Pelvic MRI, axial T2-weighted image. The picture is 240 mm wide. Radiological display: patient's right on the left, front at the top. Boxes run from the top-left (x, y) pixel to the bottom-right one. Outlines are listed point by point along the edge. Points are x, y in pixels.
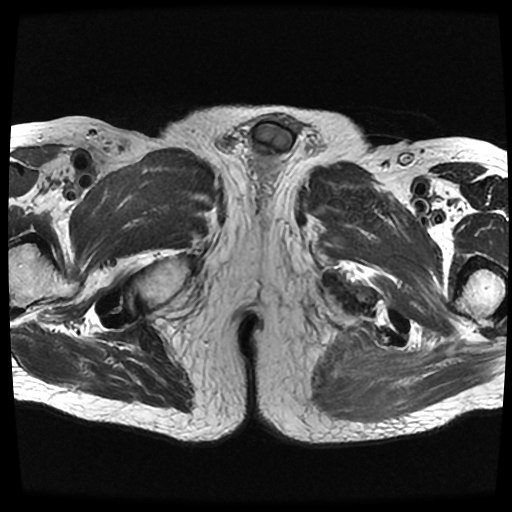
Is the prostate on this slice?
The prostate is not on this slice. The slice is inferior to the prostate apex.